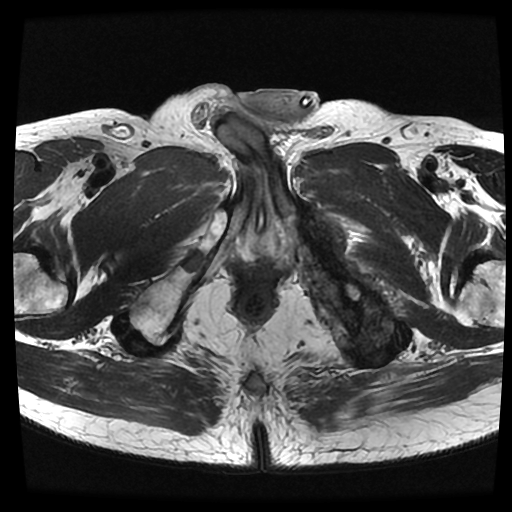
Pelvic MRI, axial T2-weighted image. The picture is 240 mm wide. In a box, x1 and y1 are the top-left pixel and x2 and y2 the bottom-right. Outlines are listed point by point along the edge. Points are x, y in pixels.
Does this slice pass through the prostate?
No. The slice lies below the apex of the gland.